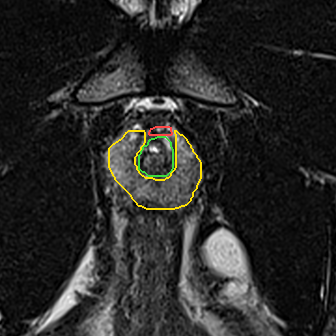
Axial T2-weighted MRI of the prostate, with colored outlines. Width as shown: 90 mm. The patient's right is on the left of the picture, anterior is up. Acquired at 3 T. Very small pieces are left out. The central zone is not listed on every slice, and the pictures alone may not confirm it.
- Red: the anterior fibromuscular stroma.
- Outlined in yellow: the peripheral zone.
- Green: the transition zone (TZ).
On this slice the prostate is 25 mm wide and 23 mm front to back. The peripheral zone has higher T2 signal than the transition zone.